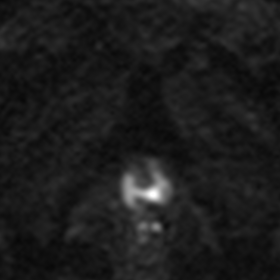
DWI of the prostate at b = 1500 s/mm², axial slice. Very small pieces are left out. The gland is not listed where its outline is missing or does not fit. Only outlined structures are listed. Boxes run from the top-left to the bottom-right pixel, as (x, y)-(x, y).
Position of the prostate: box (114, 152)-(182, 217). The lesion (left side of the gland, crossing the midline): box (136, 174)-(173, 208). It takes up about 30% of the gland's cross-section. Relative to the tissue around it, it is markedly hyperintense.